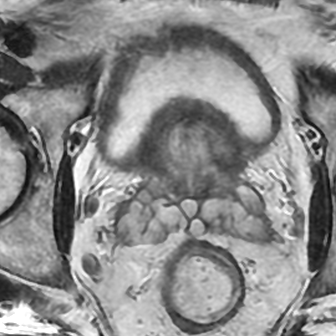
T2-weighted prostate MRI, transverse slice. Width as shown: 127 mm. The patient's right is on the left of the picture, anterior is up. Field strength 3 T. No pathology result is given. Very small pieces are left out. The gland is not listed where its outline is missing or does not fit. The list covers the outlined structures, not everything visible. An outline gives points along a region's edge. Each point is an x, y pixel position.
- This slice is at the base.
- The prostate is at outline 180,96 216,106 254,146 246,168 206,195 184,196 137,163 137,140 151,116 165,99.
- This slice has no outlined lesion.
- The gland measures 44 mm transverse by 37 mm anteroposterior on this slice.